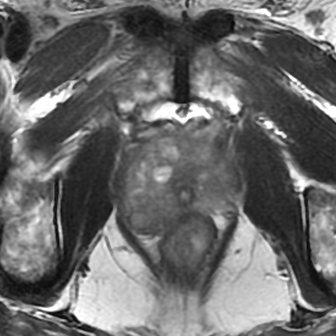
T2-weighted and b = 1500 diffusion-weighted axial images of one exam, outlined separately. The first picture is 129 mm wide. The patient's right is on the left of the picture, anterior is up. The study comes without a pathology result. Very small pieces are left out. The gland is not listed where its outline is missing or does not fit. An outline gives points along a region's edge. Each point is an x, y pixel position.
T2: lesion at outline 146,181 173,187 189,215 159,234 132,232 122,203 129,188.
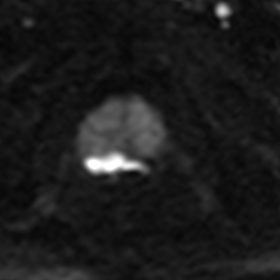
DWI: lesion at outline 97,140 128,140 143,146 153,156 156,173 147,182 130,186 93,185 81,170 81,153.
The lesion outlined on T2 is in the right posterior gland and measures 25 x 20 mm. The lesion outlined on DWI is in the posterior gland on both sides of the midline.